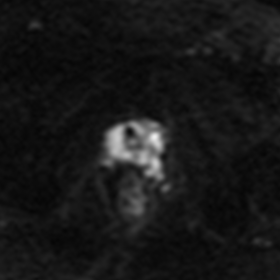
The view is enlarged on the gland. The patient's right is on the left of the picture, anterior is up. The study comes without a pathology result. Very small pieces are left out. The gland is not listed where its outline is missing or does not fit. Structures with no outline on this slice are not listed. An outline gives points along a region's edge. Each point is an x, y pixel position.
- Axial diffusion-weighted MRI of the prostate (b = 1500 s/mm²).
- The prostate is at outline 137,109 157,109 170,115 181,132 178,181 169,195 148,195 122,172 109,172 95,163 95,142 106,120 119,112.
- The lesion lies in the left side of the gland: outline 155,122 171,136 171,176 161,186 140,179 130,163 134,144. It takes up about 35% of the gland's cross-section. It is hyperintense to the adjacent prostate tissue.